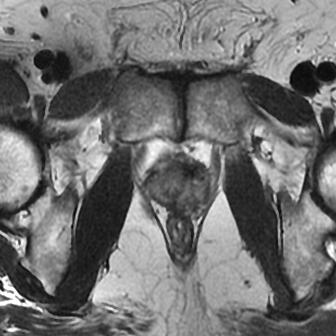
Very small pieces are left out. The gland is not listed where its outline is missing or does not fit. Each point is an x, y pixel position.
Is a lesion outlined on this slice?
Yes, one.
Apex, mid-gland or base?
Mid-gland.
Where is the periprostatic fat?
(146, 149).
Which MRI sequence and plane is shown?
Prostate MRI, axial T2-weighted image.
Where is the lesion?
(193, 197).
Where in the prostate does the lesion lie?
In the left side of the gland, crossing the midline.
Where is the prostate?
(184, 183).